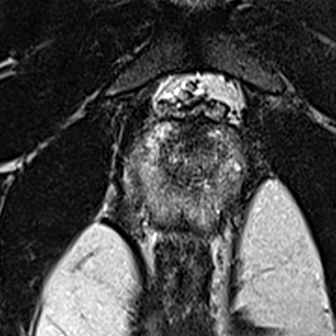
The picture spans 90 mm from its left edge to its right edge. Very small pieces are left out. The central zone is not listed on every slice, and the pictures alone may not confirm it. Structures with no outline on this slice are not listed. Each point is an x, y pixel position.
{"study": "Prostate MRI, axial T2-weighted image", "peripheral zone (PZ)": "(160, 196)", "transition zone": "(191, 160)", "anterior fibromuscular stroma": "(185, 128)", "transition zone share": "about 25% of the gland's area", "peripheral zone signal": "hyperintense to the transition zone"}